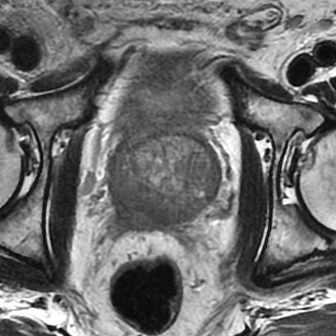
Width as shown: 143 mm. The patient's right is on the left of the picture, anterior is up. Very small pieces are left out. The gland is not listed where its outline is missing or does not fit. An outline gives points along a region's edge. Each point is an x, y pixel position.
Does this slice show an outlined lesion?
Yes, one.
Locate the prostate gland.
Outline (157, 131) (192, 131) (210, 139) (222, 172) (216, 197) (182, 228) (158, 238) (128, 233) (115, 239) (108, 232) (109, 158) (119, 141).
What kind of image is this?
Axial T2W image from a prostate MRI.
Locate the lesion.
Outline (122, 152) (130, 158) (143, 185) (173, 210) (173, 224) (148, 231) (126, 228) (115, 232) (118, 201) (113, 170).
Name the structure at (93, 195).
The periprostatic fat.
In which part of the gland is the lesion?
In the right side of the gland.
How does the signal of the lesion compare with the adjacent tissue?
Mildly hypointense.